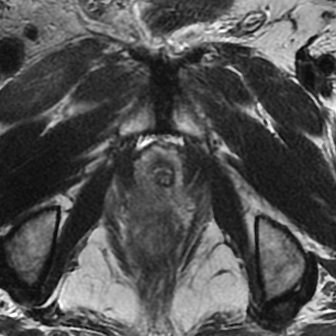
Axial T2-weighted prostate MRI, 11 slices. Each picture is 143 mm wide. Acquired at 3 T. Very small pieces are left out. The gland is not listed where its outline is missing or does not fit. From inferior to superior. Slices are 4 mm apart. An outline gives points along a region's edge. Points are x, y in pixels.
Picture 1, apex. Position of the prostate gland: outline (153, 141) (178, 147) (181, 183) (167, 197) (165, 218) (139, 225) (126, 204) (134, 186) (131, 163). The lesion lies in the right posterior gland: outline (138, 182) (155, 182) (165, 191) (161, 212) (153, 219) (138, 220) (132, 211) (131, 198).
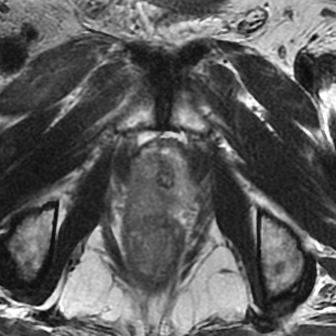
Picture 2, apex. The prostate gland is at outline (147, 147) (182, 154) (189, 197) (161, 228) (140, 230) (121, 217) (120, 191) (130, 159). The lesion lies in the right posterior gland: outline (141, 177) (154, 180) (160, 188) (164, 219) (153, 228) (131, 222) (121, 205) (128, 189).
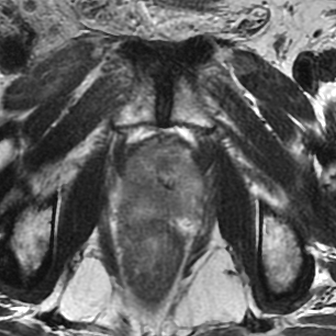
Picture 3, apex. Prostate gland: outline (157, 138) (185, 144) (205, 184) (204, 200) (177, 222) (151, 220) (125, 208) (119, 195) (126, 156). The lesion lies in the right side of the gland, crossing the midline: outline (133, 156) (143, 157) (158, 177) (181, 195) (185, 206) (181, 214) (165, 218) (126, 203) (123, 198) (125, 170).
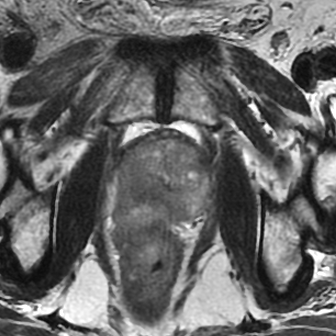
Picture 4, mid-gland. Prostate gland: outline (164, 136) (188, 140) (209, 157) (210, 198) (186, 221) (121, 230) (112, 220) (119, 159) (132, 143). The lesion (right side of the gland, crossing the midline): outline (144, 144) (168, 175) (189, 213) (128, 228) (118, 221) (123, 165) (128, 153).
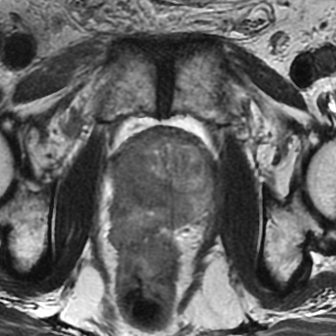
Picture 5, mid-gland. The prostate gland is at outline (163, 128) (192, 134) (214, 157) (213, 199) (182, 227) (118, 250) (108, 240) (110, 161) (128, 140). The lesion is in the right side of the gland, crossing the midline, at outline (125, 151) (131, 151) (152, 178) (183, 197) (189, 204) (189, 214) (180, 223) (156, 228) (118, 247) (112, 210) (118, 196) (116, 175).
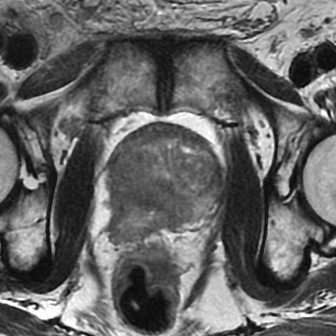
Picture 6, mid-gland. Prostate gland: outline (154, 122) (211, 141) (220, 166) (218, 198) (213, 212) (193, 225) (113, 246) (111, 155) (129, 133). The lesion lies in the right peripheral zone: outline (129, 152) (158, 185) (185, 202) (190, 212) (178, 222) (117, 241) (113, 235) (113, 171) (118, 157).
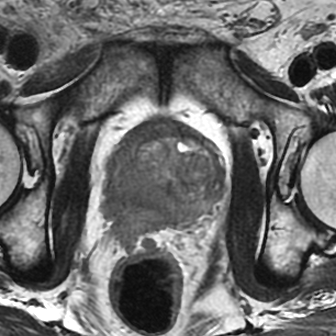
Picture 7, mid-gland. Prostate gland: outline (155, 118) (182, 123) (217, 143) (224, 165) (221, 198) (202, 220) (152, 234) (138, 250) (126, 252) (108, 226) (103, 185) (121, 138). The lesion (right posterior peripheral zone): outline (123, 165) (133, 180) (170, 214) (167, 223) (145, 232) (132, 246) (119, 237) (108, 206) (112, 170).
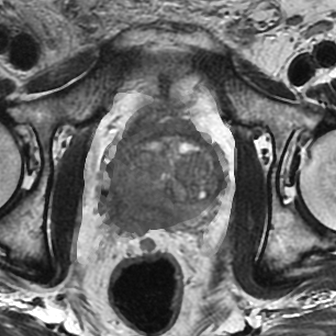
Picture 8, mid-gland. Position of the prostate gland: outline (154, 125) (200, 132) (218, 155) (224, 188) (201, 216) (121, 240) (97, 212) (97, 201) (106, 192) (107, 161) (122, 137). The lesion lies in the right posterior gland: outline (115, 156) (144, 177) (157, 193) (172, 200) (175, 210) (166, 222) (142, 226) (127, 233) (110, 221) (105, 204) (111, 189).
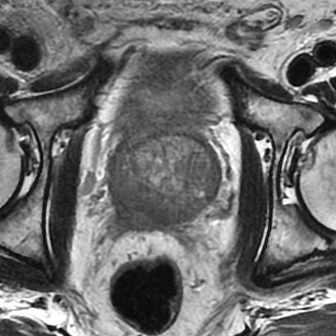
Picture 9, base. Prostate gland: outline (157, 131) (192, 131) (210, 139) (222, 172) (216, 197) (182, 228) (158, 238) (128, 233) (115, 239) (108, 232) (109, 158) (119, 141). The lesion is in the right side of the gland, at outline (122, 152) (130, 158) (143, 185) (173, 210) (173, 224) (148, 231) (126, 228) (115, 232) (118, 201) (113, 170).
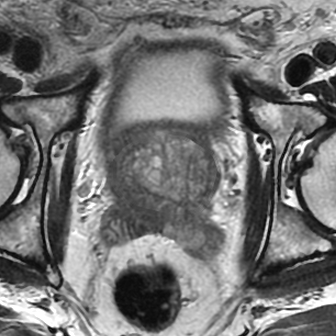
Picture 10, base. The prostate gland is at outline (167, 132) (190, 137) (217, 161) (213, 194) (193, 216) (136, 208) (111, 179) (112, 156) (125, 144).
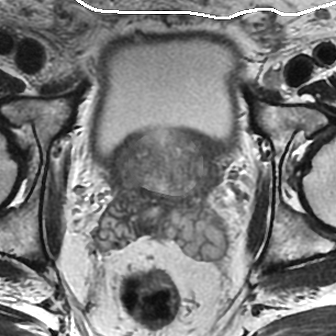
Picture 11, base. The prostate gland is at outline (154, 132) (189, 137) (204, 154) (204, 176) (183, 197) (154, 194) (130, 180) (129, 148).
Summary: Prostate: 51 mm transverse, 56 mm anteroposterior, 44 mm craniocaudal; outlined volume about 60 mL. The lesion: right side of the gland, apex to base, outlined on pictures 1 to 9, about 18 mL; mildly hypointense to the adjacent tissue on picture 5.